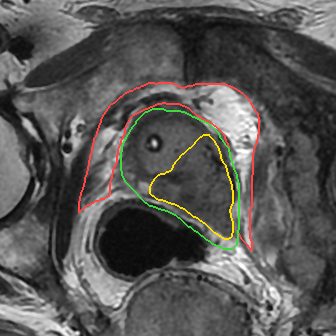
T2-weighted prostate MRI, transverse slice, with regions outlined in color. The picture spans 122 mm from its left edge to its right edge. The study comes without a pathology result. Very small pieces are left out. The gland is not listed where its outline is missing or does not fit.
Outlines: The red line outlines the periprostatic adipose tissue. Outlined in green: the prostate. The yellow line outlines a lesion in the left side of the gland, crossing the midline.
Relative to the tissue around it, the lesion is mildly hypointense. The gland measures 42 mm transverse by 50 mm anteroposterior on this slice.